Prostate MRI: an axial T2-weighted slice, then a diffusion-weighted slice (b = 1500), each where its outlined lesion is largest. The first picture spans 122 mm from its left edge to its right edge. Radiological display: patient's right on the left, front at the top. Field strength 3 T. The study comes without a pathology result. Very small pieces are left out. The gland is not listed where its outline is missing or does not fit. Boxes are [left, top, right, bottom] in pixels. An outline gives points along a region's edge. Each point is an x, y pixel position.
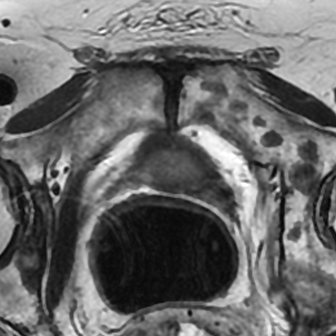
T2: lesion at outline 178,141 186,141 200,147 212,160 228,185 228,195 234,206 234,213 226,212 222,206 203,195 183,193 172,185 174,177 193,176 197,171 193,162 181,151 174,148.
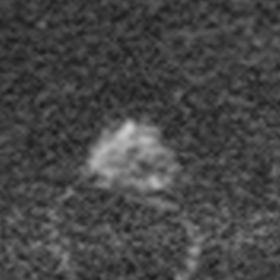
DWI: lesion at box [123, 134, 187, 201].
The lesion outlined on T2 is in the left side of the gland and measures 33 x 17 mm. The lesion outlined on DWI is in the left side of the gland, crossing the midline.